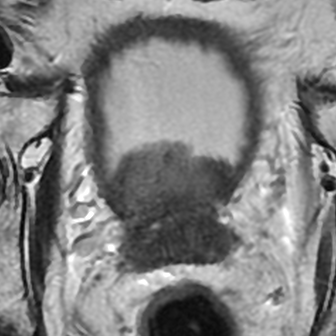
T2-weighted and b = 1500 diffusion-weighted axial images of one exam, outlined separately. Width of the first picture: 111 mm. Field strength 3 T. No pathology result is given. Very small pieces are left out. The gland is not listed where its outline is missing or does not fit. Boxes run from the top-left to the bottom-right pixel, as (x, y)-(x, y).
T2: lesion at box (120, 202)-(249, 273).
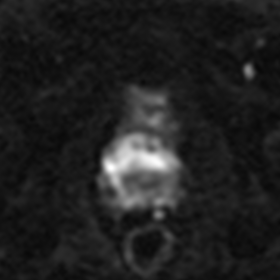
DWI: lesion at box (98, 130)-(182, 192).
The lesion outlined on T2 is in the prostate region, across the midline and measures 44 x 24 mm. The lesion outlined on DWI is in the gland on both sides of the midline.